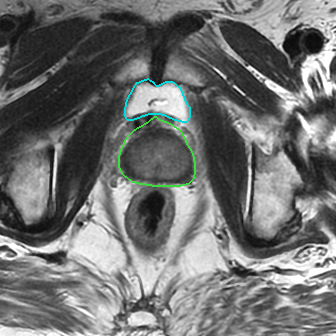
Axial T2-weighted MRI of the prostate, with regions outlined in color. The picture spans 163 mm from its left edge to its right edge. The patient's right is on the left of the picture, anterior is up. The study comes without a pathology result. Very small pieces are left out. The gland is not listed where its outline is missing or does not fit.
Cyan: the periprostatic adipose tissue. The green line outlines the prostate gland.
On this slice the prostate is 36 mm wide and 32 mm front to back.